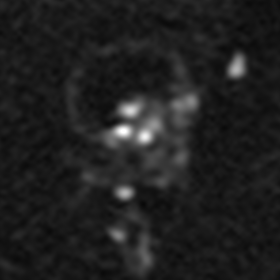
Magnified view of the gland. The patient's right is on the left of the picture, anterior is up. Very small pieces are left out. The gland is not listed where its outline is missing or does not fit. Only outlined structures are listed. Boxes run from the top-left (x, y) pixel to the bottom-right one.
Findings: Axial diffusion-weighted MRI of the prostate (b = 1500 s/mm²). The prostate is at box (74, 80) to (211, 213). The lesion (gland on both sides of the midline): box (74, 80) to (211, 213). It occupies about 90% of the gland on this slice.